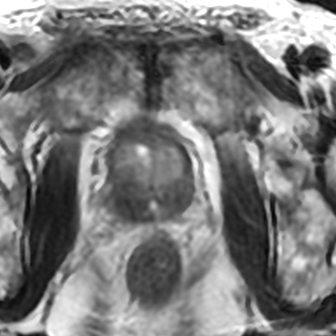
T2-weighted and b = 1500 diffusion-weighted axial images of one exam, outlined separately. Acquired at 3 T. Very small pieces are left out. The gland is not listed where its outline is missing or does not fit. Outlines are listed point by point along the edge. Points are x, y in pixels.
T2: lesion at outline (179, 175) (191, 175) (200, 186) (196, 205) (185, 218) (163, 228) (144, 228) (118, 217) (114, 193) (122, 182) (139, 180) (153, 185).
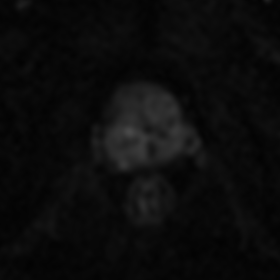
DWI: lesion at outline (120, 107) (147, 124) (188, 118) (195, 129) (195, 153) (170, 171) (134, 181) (106, 177) (99, 170) (92, 136) (96, 125).
The lesion outlined on T2 is in the posterior gland on both sides of the midline. The lesion outlined on DWI is in the gland on both sides of the midline.